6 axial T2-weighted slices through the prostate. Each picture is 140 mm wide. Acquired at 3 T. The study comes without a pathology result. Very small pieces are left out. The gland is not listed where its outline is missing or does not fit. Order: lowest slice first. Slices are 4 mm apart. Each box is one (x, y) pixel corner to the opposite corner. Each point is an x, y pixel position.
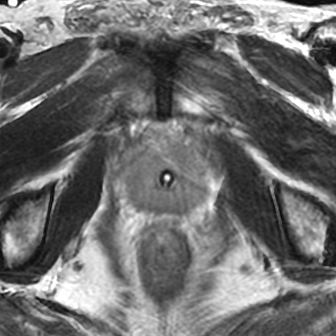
Picture 1, apex. Position of the prostate: box (114, 123) to (219, 220). The lesion (right posterior gland): (137, 190).
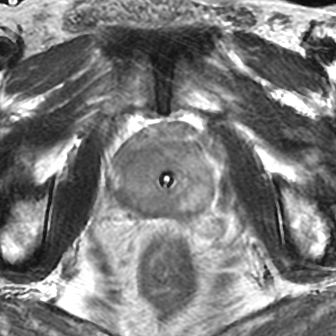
Picture 2, mid-gland. The prostate is at box (103, 120) to (220, 220). The lesion lies in the right posterior peripheral zone: (127, 198).
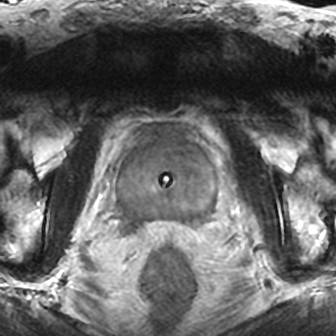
Picture 3, mid-gland. The prostate is at box (106, 122) to (226, 241). The lesion lies in the right posterior peripheral zone: (132, 213).
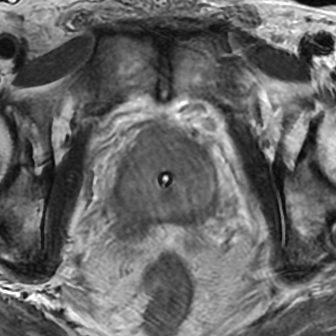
Picture 4, mid-gland. Position of the prostate: box (109, 127) to (219, 241). The lesion (right posterior peripheral zone): (130, 222).
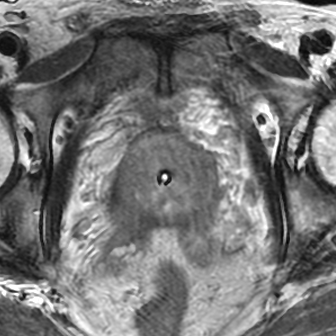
Picture 5. Position of the prostate: box (104, 128) to (229, 255). The lesion lies in the right posterior gland: (138, 222).
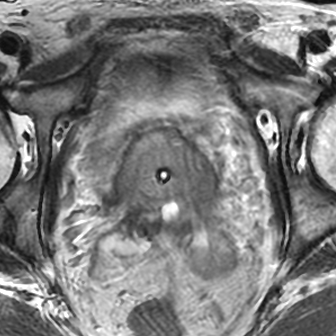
Picture 6. Prostate: box (107, 120) to (221, 245). The lesion is in the right posterior gland, at (148, 222).
Summary: Largest cross-section on picture 5: 52 x 53 mm (transverse x anteroposterior). The lesion is in the right posterior peripheral zone, on pictures 1 to 6, largest on picture 5 (25 x 20 mm), about 4.2 mL; mildly hypointense to the adjacent tissue on picture 5. Outlined periprostatic fat: about 32 mL, or 0.8 times the gland's volume.